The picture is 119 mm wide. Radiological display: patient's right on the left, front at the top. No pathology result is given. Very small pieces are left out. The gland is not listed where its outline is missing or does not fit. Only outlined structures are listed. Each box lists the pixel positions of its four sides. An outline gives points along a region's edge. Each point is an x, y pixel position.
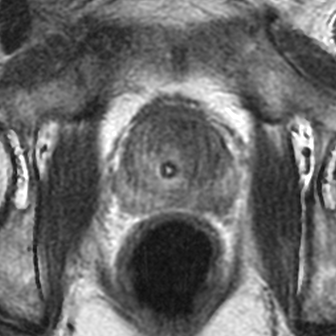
Axial T2-weighted MRI of the prostate. This slice is at the mid-gland. Position of the prostate gland: box left=111, top=95, right=252, bottom=222. Periprostatic fat: outline (135, 71) (161, 71) (176, 78) (199, 72) (215, 72) (227, 76) (257, 120) (256, 150) (252, 150) (246, 136) (216, 106) (181, 90) (165, 92) (145, 102) (120, 127) (114, 144) (103, 163) (98, 164) (97, 136) (100, 122) (116, 88) (127, 75). It is outlined anterior to and on both sides of the prostate. Anterior midline fat thickness: 5 mm. Fat-to-gland area ratio on this slice: about 0.4. The lesion lies in the left side of the gland, in 2 parts on this slice: box left=172, top=114, right=233, bottom=184; box left=195, top=188, right=229, bottom=214. It takes up about 30% of the gland's cross-section. It is mildly hypointense to the adjacent prostate tissue. On this slice the prostate is 50 mm wide and 45 mm front to back.